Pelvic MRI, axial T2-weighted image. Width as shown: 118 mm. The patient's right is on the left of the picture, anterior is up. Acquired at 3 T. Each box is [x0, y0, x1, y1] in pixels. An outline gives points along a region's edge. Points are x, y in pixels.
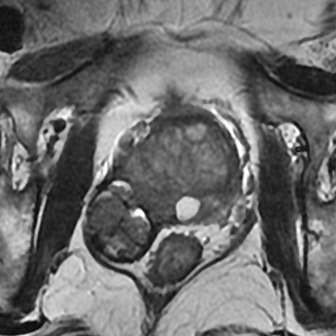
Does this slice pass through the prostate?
Yes.
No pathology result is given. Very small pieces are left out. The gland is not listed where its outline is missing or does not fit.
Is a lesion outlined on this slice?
Yes, one.
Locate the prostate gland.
Outline 170,103 206,111 229,131 239,155 234,201 221,217 199,225 204,204 187,192 170,219 150,225 138,253 114,256 88,224 91,206.
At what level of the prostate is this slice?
Mid-gland.
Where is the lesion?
Outline 152,138 158,139 160,157 174,187 172,211 146,225 138,249 118,254 101,238 90,216 122,179 134,155.
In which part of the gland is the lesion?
In the right side of the gland.
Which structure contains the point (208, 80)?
The periprostatic adipose tissue.